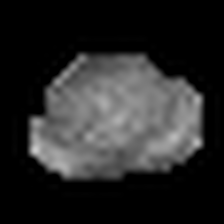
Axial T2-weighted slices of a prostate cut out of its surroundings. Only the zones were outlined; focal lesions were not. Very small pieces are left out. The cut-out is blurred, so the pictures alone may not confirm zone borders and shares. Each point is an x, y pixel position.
Picture 1. The peripheral zone (PZ) is at (174, 146).
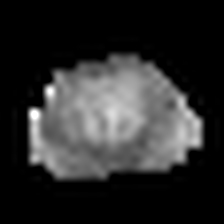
Picture 2. Peripheral zone (PZ): (50, 146).
Summary: The central gland accounts for about 60% of the outlined gland volume. The peripheral zone accounts for about 40% of the outlined gland volume.